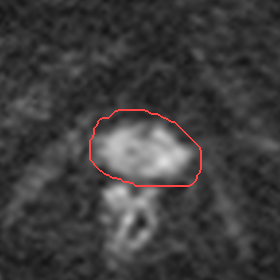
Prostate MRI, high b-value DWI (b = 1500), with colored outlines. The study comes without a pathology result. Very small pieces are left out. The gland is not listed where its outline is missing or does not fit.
Outlined in red: the prostate.